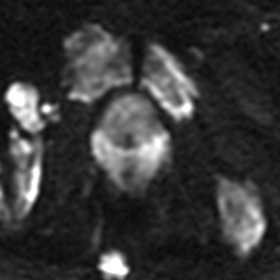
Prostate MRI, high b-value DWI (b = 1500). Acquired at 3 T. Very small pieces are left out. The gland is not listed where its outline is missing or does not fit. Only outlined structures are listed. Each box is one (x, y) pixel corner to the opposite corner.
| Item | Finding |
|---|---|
| Prostate | box (72, 95) to (177, 193) |
| Lesion | posterior gland on both sides of the midline; box (87, 130) to (170, 180); about 35% of the gland's cross-section; hyperintense to the adjacent tissue |